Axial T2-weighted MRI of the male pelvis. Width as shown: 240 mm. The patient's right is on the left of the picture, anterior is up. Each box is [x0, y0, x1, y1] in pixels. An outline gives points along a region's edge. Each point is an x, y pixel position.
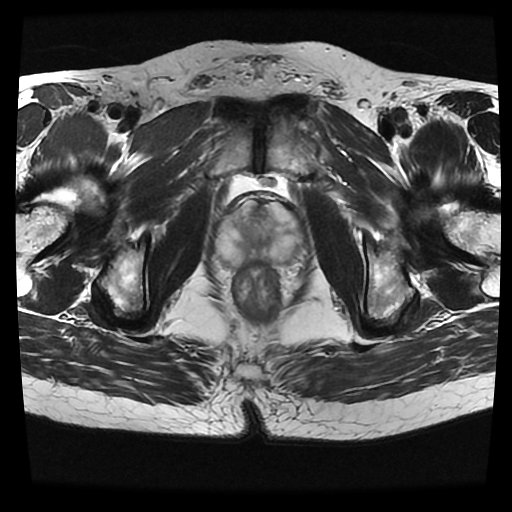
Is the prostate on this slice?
Yes.
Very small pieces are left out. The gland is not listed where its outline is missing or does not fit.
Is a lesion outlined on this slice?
Yes, one.
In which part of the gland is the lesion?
In the right central gland, crossing the midline.
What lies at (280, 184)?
The periprostatic fat.
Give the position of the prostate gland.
Box [213, 193, 307, 270].
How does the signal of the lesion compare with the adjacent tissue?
Hypointense.
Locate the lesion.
Box [236, 219, 275, 251].
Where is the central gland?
Box [232, 203, 280, 255].